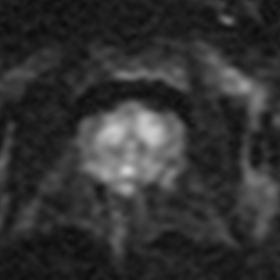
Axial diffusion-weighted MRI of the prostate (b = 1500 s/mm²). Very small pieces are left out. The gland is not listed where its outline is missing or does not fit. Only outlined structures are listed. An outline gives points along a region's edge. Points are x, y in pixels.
- The prostate is at outline (112, 99) (163, 102) (182, 110) (197, 129) (197, 162) (190, 173) (149, 195) (98, 195) (76, 188) (61, 165) (61, 132) (73, 113) (86, 113).
- This slice has no outlined lesion.